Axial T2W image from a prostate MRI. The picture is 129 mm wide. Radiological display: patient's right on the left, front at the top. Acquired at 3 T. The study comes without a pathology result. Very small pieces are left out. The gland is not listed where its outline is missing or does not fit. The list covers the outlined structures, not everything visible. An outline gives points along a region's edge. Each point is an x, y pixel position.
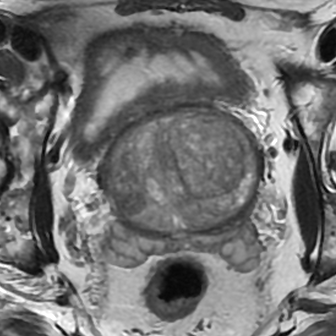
The prostate is at outline (178, 103) (217, 106) (250, 128) (266, 164) (264, 192) (245, 216) (219, 231) (192, 239) (134, 237) (100, 193) (101, 158) (132, 121). The central gland is at outline (178, 103) (217, 106) (250, 128) (266, 164) (264, 192) (245, 216) (219, 231) (192, 239) (134, 237) (100, 193) (101, 158) (132, 121). This slice has no outlined lesion.